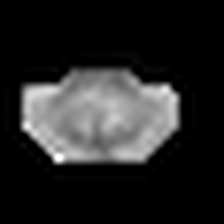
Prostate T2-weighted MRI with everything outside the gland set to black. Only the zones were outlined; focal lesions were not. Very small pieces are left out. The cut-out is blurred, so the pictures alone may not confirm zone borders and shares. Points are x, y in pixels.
Picture 1. The central gland is at (96, 107).
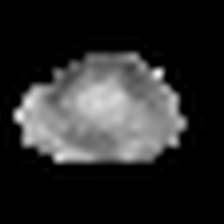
Picture 2. Central gland: (105, 97).
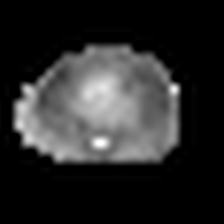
Picture 3. Central gland: (107, 95).
Summary: The gland's cross-section is largest on picture 3. The central gland accounts for about 60% of the outlined gland volume.